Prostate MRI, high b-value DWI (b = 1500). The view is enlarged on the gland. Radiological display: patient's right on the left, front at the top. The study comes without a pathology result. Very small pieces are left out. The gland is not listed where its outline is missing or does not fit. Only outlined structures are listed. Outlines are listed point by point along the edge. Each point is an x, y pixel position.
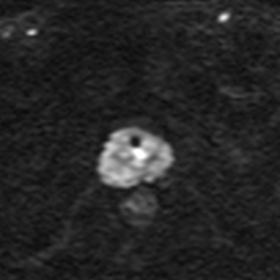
Findings: Position of the prostate: outline 116,117 150,117 170,126 186,145 187,168 175,188 136,205 102,210 77,180 77,156 90,129. The lesion is in the right side of the gland, crossing the midline, at outline 109,135 145,141 155,151 155,169 148,182 121,198 101,193 89,174 93,147. It takes up about 40% of the gland's cross-section. It is markedly hyperintense to the adjacent prostate tissue.